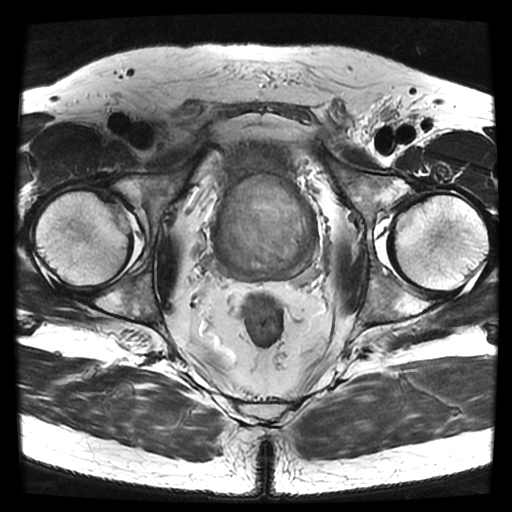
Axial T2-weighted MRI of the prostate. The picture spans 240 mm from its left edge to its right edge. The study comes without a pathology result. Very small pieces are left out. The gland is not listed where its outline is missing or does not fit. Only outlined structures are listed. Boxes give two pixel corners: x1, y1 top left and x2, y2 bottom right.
Prostate gland: box x1=208 y1=172 x2=321 y2=283. This slice has no outlined lesion. The gland measures 53 mm transverse by 52 mm anteroposterior on this slice.